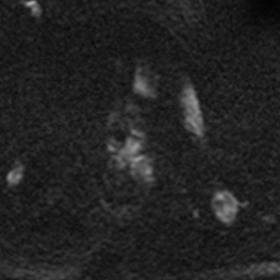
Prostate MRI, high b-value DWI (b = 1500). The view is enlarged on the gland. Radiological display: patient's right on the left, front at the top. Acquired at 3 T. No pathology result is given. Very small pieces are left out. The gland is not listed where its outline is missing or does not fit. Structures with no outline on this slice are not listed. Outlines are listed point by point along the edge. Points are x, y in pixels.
Findings: The lesion is in the prostate region, mostly left of the midline, at outline (133, 119) (142, 120) (149, 149) (158, 164) (158, 177) (154, 184) (147, 188) (135, 188) (125, 183) (105, 154) (105, 146) (119, 143).